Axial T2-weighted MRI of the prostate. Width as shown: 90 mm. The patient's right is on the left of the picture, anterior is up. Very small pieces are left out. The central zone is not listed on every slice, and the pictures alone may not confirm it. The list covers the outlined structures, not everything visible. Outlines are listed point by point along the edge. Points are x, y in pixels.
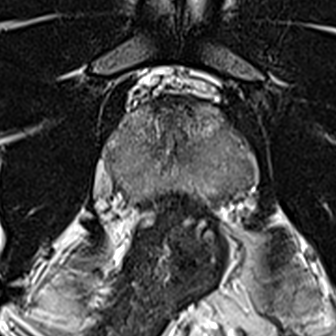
Findings: Position of the peripheral zone: outline 196,103 207,105 229,122 246,141 257,165 251,191 242,198 178,189 159,189 152,198 142,198 124,191 106,155 119,120 148,104 145,144 167,166 187,166 203,146. Transition zone (TZ): outline 161,108 192,110 201,122 203,144 192,164 165,163 145,145 149,113. The anterior fibromuscular stroma (AFMS) is at outline 161,97 193,99 195,105 192,107 163,107 153,110 151,101. On this slice the prostate is 40 mm wide and 27 mm front to back. About 25% of the gland's area here is transition zone.